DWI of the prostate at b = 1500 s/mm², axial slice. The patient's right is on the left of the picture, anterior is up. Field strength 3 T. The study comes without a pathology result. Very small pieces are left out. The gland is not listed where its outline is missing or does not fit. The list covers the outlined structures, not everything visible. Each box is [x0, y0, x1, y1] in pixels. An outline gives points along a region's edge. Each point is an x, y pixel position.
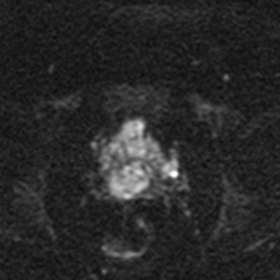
- Prostate: box [82, 104, 191, 208].
- The lesion (gland on both sides of the midline, in 2 parts on this slice): box [104, 159, 150, 198]; outline 133,116 139,116 150,125 150,142 153,148 177,162 177,170 172,179 157,177 143,160 128,150 126,120. It occupies about 35% of the gland on this slice. Relative to the tissue around it, it is markedly hyperintense.